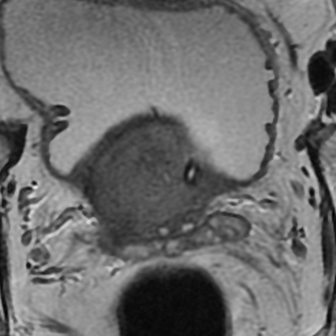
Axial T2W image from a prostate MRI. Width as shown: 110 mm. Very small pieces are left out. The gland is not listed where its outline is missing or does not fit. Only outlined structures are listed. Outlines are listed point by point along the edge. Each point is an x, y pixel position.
The slice passes through the prostate at the base. Position of the prostate gland: outline 164,118 194,142 206,186 172,224 108,225 87,203 97,153 116,136. The central gland is at outline 164,118 194,142 206,186 172,224 108,225 87,203 97,153 116,136. No lesion is outlined on this slice.